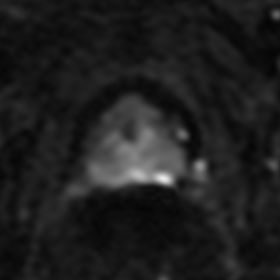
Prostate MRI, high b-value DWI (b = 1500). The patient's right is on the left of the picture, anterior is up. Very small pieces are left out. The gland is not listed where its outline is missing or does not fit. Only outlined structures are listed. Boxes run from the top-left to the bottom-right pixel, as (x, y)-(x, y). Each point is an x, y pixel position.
{"prostate": "box (76, 85)-(198, 202)", "lesion": "left posterior gland; (165, 178); hyperintense to the adjacent tissue"}